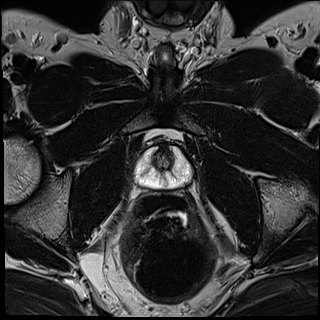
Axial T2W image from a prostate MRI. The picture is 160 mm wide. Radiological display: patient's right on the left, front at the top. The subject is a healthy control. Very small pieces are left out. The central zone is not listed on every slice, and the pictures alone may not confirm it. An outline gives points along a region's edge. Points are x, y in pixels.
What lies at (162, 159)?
The transition zone (TZ).
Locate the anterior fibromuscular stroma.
Outline (160, 144) (169, 144) (170, 148) (166, 148) (162, 146) (159, 147) (158, 145).
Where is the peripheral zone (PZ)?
Outline (154, 146) (155, 151) (149, 160) (160, 173) (170, 172) (177, 161) (170, 148) (177, 146) (182, 151) (193, 168) (193, 177) (187, 186) (176, 190) (153, 190) (137, 185) (133, 177) (134, 165) (139, 155).